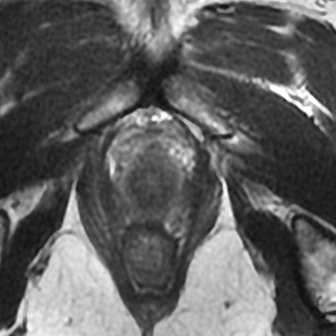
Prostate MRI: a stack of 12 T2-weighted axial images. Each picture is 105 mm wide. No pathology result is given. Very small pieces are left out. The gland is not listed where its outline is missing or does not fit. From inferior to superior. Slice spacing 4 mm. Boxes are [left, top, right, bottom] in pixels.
Picture 1, apex. Position of the prostate gland: box [108, 112, 199, 226].
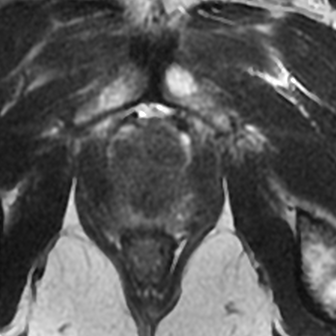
Picture 2, apex. Position of the prostate gland: box [106, 117, 199, 226].
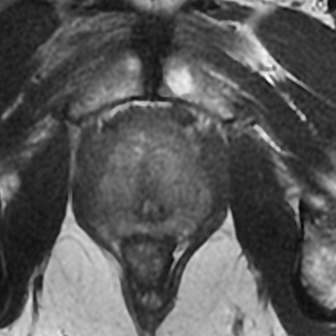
Picture 3, apex. The prostate gland is at box [81, 108, 223, 243].
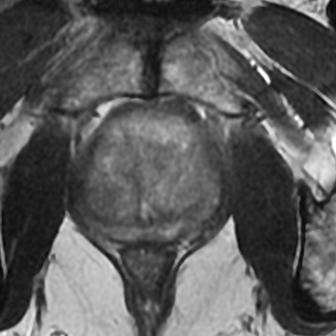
Picture 4, apex. Position of the prostate gland: box [68, 97, 238, 249]. Lesion 1 is in the right posterior central gland, at box [123, 169, 146, 226].
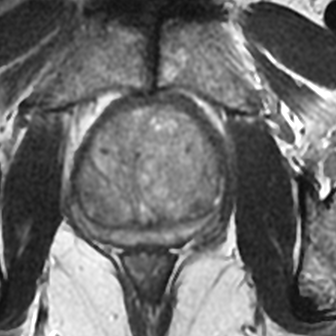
Picture 5, mid-gland. Position of the prostate gland: box [65, 100, 230, 247].
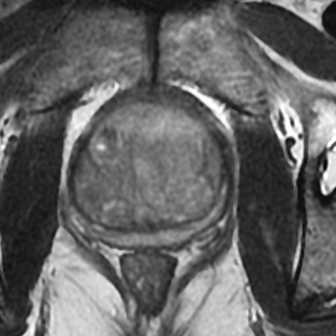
Picture 6, mid-gland. Position of the prostate gland: box [63, 79, 238, 250]. Lesion 2 is in the right anterior central gland, at box [89, 126, 117, 162].
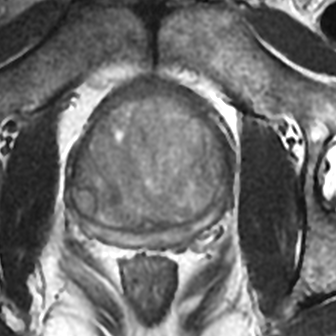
Picture 7, mid-gland. The prostate gland is at box [60, 76, 236, 250]. Lesion 3 lies in the right posterior central gland: box [102, 175, 122, 208].
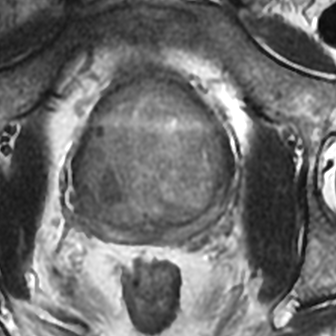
Picture 8, mid-gland. Position of the prostate gland: box [57, 67, 238, 253]. Lesion 3 is in the right posterior central gland, at box [96, 166, 122, 207].
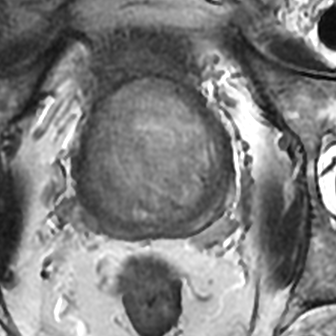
Picture 9, base. Position of the prostate gland: box [68, 74, 238, 241].
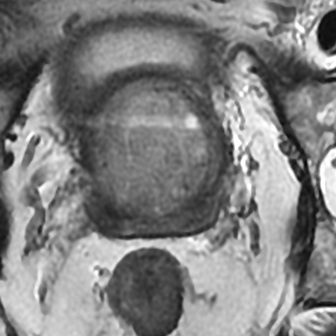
Picture 10, base. Position of the prostate gland: box [78, 68, 236, 244].
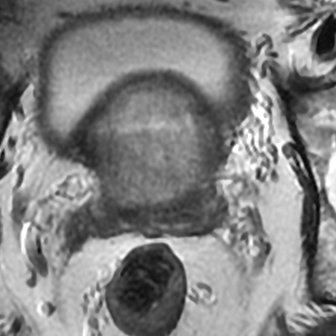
Picture 11, base. Prostate gland: box [86, 76, 226, 222].
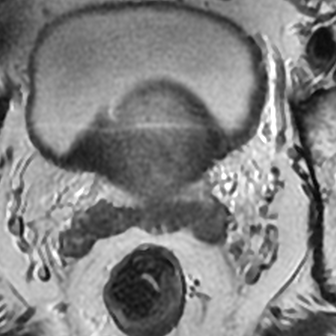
Picture 12, base. Prostate gland: box [96, 88, 214, 204].
Prostate: 56 mm transverse, 58 mm anteroposterior, 48 mm craniocaudal; outlined volume about 84 mL. Lesion 1 is in the right posterior central gland, apex, on picture 4 (18 x 7 mm), about 0.4 mL. Lesion 2: right anterior central gland, mid-gland, outlined on picture 6 (12 x 9 mm), about 0.3 mL. Lesion 3: right posterior central gland, mid-gland, outlined on pictures 7 to 8, largest on picture 8 (13 x 8 mm), about 0.5 mL; mildly hypointense to the adjacent tissue on picture 8. The outlined periprostatic adipose tissue has a volume of about 4.9 mL, 0.1 times that of the gland.